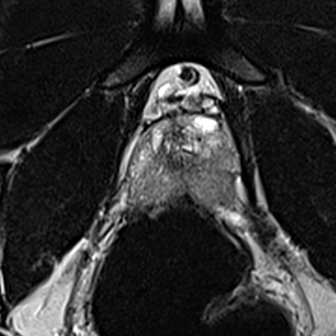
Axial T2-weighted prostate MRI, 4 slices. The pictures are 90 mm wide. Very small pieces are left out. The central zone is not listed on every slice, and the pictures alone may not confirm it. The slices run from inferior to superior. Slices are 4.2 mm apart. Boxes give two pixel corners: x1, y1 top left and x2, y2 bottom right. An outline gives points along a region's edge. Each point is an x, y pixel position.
Picture 1. The peripheral zone lies on both sides: on the right at box x1=130 y1=122 x2=179 y2=201; on the left at outline 203,119 218,124 233,154 235,189 222,206 205,202 185,179 207,165 213,154 213,139.
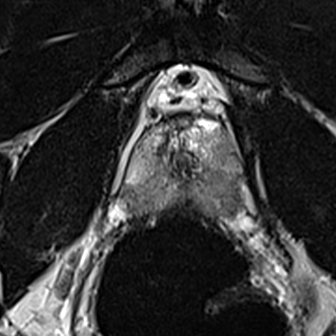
Picture 2. The peripheral zone lies on both sides: on the right at box x1=127 y1=124 x2=175 y2=210; on the left at box x1=196 y1=123 x2=242 y2=216.
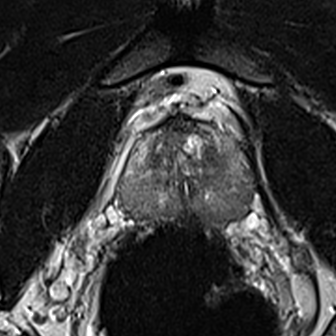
Picture 3. Peripheral zone: right part box x1=117 y1=128 x2=175 y2=221; left part outline 206,124 214,124 231,138 252,170 254,191 240,218 218,221 196,202 198,191 215,182 224,169 226,153 211,141.
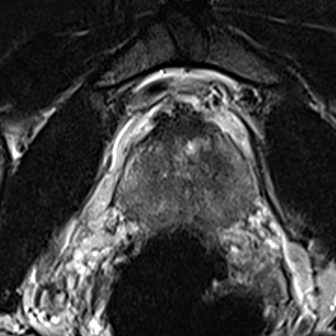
Picture 4. Central zone: box x1=170 y1=201 x2=220 y2=223.
{"gland": "37 x 29 mm (transverse x anteroposterior) at its widest", "transition zone": "about 25% of the outlined gland", "peripheral zone": "about 60% of the outlined gland"}